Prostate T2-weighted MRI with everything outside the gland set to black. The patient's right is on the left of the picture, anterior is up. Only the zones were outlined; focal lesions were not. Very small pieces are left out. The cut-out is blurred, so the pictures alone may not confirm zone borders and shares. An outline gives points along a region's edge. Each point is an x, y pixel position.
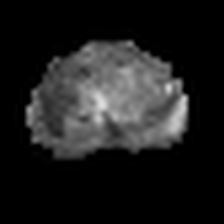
Picture 1. The peripheral zone is at outline (180, 81) (188, 100) (188, 127) (182, 141) (170, 148) (142, 149) (138, 153) (99, 149) (83, 159) (56, 159) (50, 149) (32, 141) (26, 120) (28, 108) (45, 126) (61, 132) (73, 127) (145, 127) (160, 119).
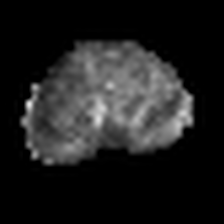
Picture 2. The peripheral zone is at outline (33, 85) (42, 87) (37, 112) (43, 124) (60, 138) (72, 137) (79, 127) (98, 127) (114, 138) (137, 137) (146, 128) (168, 116) (185, 91) (193, 97) (193, 123) (183, 130) (181, 137) (170, 148) (159, 149) (151, 154) (133, 154) (125, 149) (100, 149) (95, 158) (78, 164) (44, 164) (32, 157) (26, 143) (26, 131) (21, 124).
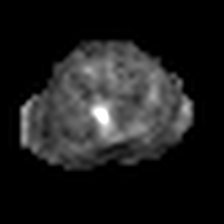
Picture 3. Peripheral zone: outline (174, 75) (182, 81) (182, 91) (193, 103) (193, 124) (182, 141) (158, 159) (146, 159) (133, 165) (110, 160) (93, 170) (67, 170) (39, 159) (21, 145) (21, 108) (34, 95) (42, 96) (43, 124) (57, 148) (103, 149) (117, 143) (146, 143) (160, 135) (177, 106) (178, 90) (173, 83).
{"central gland": "about 70% of the outlined gland", "peripheral zone": "about 30% of the outlined gland"}